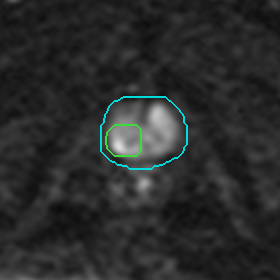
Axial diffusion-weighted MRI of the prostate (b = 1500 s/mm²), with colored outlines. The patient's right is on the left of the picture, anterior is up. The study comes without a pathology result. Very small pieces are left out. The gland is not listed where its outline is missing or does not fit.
Outlines: The cyan line outlines the prostate gland. Outlined in green: a lesion in the right side of the gland.
Relative to the tissue around it, the lesion is hyperintense.